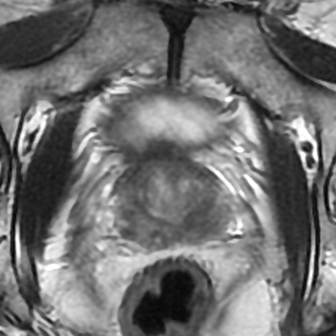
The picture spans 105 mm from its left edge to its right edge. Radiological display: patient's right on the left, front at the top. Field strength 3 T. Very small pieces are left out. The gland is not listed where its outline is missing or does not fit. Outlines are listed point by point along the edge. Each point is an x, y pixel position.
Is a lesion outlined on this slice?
No.
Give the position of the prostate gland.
Outline 161,149 198,159 239,189 248,205 240,236 217,248 152,255 131,254 116,242 108,228 114,185 135,161.
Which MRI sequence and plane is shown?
Prostate MRI, axial T2-weighted image.
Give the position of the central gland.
Outline 161,155 204,169 217,186 208,219 187,234 156,232 134,205 137,173.
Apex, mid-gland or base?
Base.